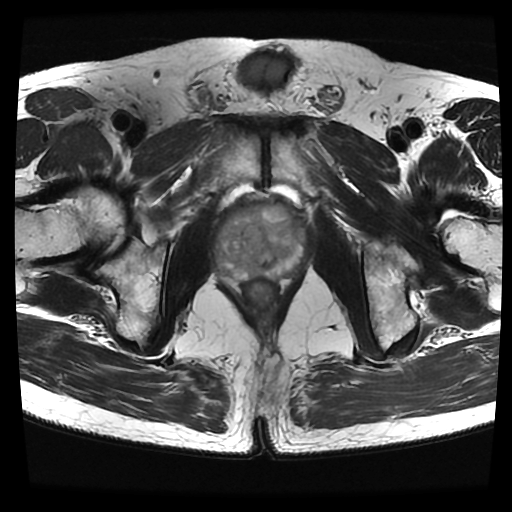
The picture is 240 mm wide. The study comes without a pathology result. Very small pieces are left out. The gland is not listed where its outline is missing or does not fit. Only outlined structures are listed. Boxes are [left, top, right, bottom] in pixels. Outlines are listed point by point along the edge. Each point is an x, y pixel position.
Findings: Axial T2-weighted MRI of the prostate. Position of the prostate: box [208, 201, 311, 287]. The periprostatic adipose tissue appears in 2 pieces: outline 237,183 249,183 250,192 228,209 217,211 216,203 220,195 228,187; outline 280,179 294,183 303,191 304,204 302,206 295,206 261,190 264,185 278,182. It lies anterior to the gland. The lesion lies in the midline of the gland: box [242, 222, 276, 271]. Size on this slice: 26 x 12 mm. The gland measures 48 mm transverse by 40 mm anteroposterior on this slice.